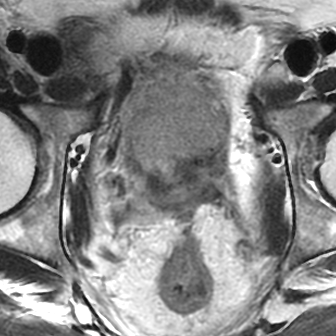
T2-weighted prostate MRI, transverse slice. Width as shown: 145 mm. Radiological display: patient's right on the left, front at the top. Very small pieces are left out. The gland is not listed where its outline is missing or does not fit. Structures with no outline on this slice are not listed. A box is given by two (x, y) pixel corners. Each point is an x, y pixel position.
Position of the prostate gland: box (122, 80)-(234, 224). Periprostatic adipose tissue, in 2 parts: (116, 214); (262, 195). It is outlined posterior to and on both sides of the prostate. The lesion is in the gland on both sides of the midline, in 2 parts on this slice, at box (122, 80)-(228, 170); box (149, 165)-(224, 211). It occupies about 80% of the gland on this slice.